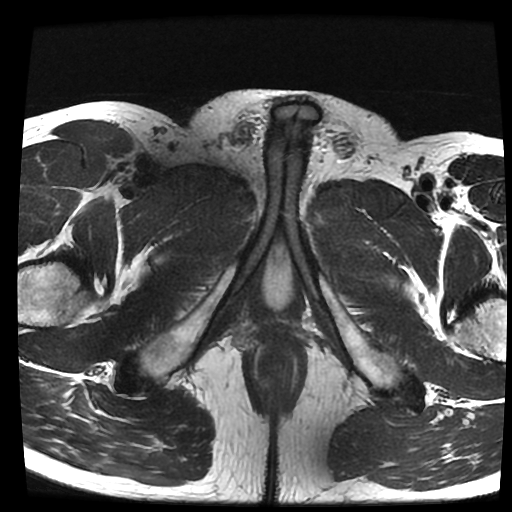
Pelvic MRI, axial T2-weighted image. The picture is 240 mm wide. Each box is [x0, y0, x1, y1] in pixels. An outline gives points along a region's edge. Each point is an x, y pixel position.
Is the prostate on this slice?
No. The slice lies below the apex of the gland.